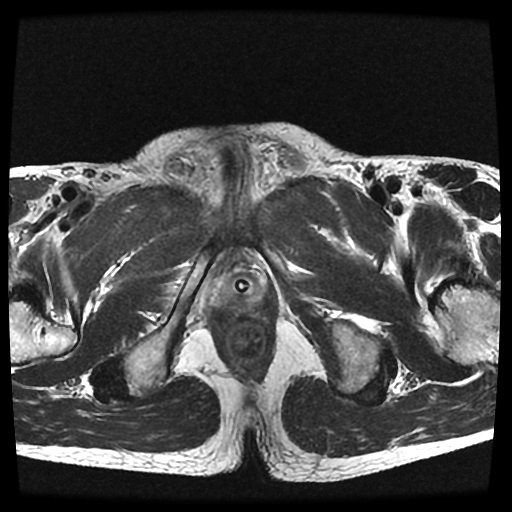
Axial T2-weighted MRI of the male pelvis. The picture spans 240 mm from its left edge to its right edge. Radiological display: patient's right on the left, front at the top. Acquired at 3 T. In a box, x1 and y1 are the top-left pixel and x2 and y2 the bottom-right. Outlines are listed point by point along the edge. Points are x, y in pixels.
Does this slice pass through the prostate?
The prostate is not on this slice. The slice is inferior to the prostate apex.